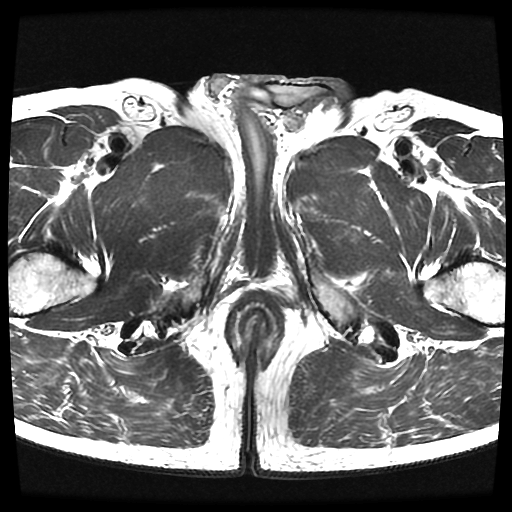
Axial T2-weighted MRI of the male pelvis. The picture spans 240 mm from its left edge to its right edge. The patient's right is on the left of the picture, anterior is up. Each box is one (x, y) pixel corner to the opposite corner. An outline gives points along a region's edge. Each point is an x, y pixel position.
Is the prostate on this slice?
No. The slice is inferior to the prostate apex.